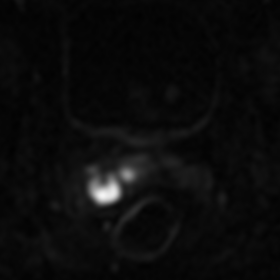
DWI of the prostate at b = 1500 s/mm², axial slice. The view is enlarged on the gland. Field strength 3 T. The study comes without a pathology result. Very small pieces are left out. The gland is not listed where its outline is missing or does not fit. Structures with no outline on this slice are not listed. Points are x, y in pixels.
Findings: The lesion (prostate region, mostly right of the midline): (102, 189).